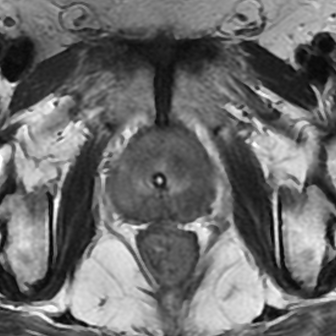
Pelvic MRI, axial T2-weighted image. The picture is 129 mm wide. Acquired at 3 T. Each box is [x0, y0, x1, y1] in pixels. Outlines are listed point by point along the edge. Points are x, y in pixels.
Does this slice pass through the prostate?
Yes.
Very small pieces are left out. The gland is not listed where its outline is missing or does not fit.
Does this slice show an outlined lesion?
Yes, one.
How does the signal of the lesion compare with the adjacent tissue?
Mildly hypointense.
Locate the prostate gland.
Box [107, 124, 224, 231].
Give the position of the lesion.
Outline 199,161 210,163 219,192 219,203 208,217 195,226 178,226 168,220 137,223 131,219 133,205 147,196 188,187 191,169.
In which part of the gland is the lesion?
In the left posterior gland, crossing the midline.
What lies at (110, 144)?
The periprostatic fat.